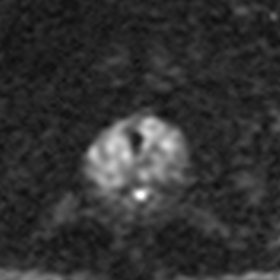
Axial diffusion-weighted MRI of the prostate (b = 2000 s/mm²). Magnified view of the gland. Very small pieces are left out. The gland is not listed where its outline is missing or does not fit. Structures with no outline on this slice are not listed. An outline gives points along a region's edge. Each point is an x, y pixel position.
The prostate is at outline 160,101 180,114 199,136 202,196 140,199 88,192 82,179 79,130 94,125 109,107. No lesion is outlined on this slice.